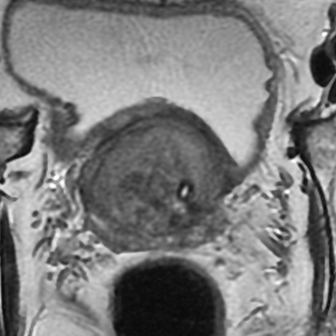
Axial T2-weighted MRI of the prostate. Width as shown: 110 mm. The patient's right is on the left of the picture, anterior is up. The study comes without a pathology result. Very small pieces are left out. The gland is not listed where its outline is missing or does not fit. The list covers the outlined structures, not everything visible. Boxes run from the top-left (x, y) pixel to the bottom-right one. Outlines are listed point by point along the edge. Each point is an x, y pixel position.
Findings: The prostate is at box (76, 113) to (224, 255). Central gland: box (92, 130) to (193, 230). The lesion lies in the left anterior gland: outline 153,124 176,125 186,130 213,160 216,185 208,212 199,212 200,188 194,179 194,172 184,161 183,154. It measures 34 x 12 mm. The gland measures 48 mm transverse by 46 mm anteroposterior on this slice.